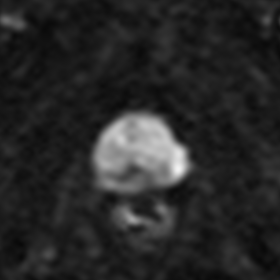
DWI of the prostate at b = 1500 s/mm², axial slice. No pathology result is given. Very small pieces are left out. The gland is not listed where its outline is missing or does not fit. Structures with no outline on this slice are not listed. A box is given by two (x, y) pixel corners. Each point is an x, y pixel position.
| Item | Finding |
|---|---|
| Prostate gland | box (79, 103)-(211, 198) |
| Lesion | left side of the gland; (179, 159); hyperintense to the adjacent tissue |